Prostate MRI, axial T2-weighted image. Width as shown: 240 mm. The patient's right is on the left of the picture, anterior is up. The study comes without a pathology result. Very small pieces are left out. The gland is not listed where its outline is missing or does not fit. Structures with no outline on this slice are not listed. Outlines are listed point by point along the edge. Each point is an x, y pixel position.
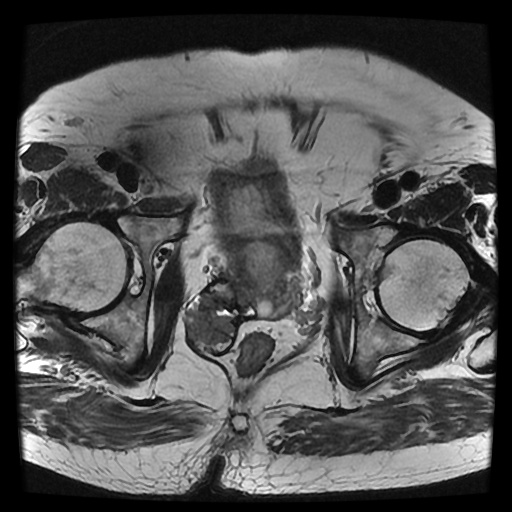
- The prostate gland is at outline 253,240 277,247 294,264 300,276 297,300 275,318 236,318 229,345 209,352 186,333 185,311 199,296 231,278 240,250.
- The lesion (right side of the gland, crossing the midline): outline 241,254 256,278 256,296 248,308 233,314 230,337 215,351 192,337 187,315 198,299 233,279. It measures 47 x 23 mm. It takes up about 45% of the gland's cross-section. It is hypointense to the adjacent prostate tissue.